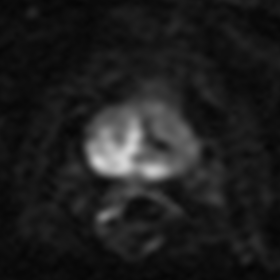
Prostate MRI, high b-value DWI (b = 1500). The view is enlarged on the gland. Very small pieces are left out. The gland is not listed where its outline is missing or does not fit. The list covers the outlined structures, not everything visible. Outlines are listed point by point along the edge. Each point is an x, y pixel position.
Position of the prostate gland: outline 121,90 165,95 197,127 206,155 190,179 122,189 90,180 77,168 77,130. The lesion lies in the right side of the gland, crossing the midline: outline 128,110 142,114 148,136 170,158 173,172 165,176 102,176 89,167 85,143 102,126 114,128. It takes up about 40% of the gland's cross-section. It is markedly hyperintense to the adjacent prostate tissue.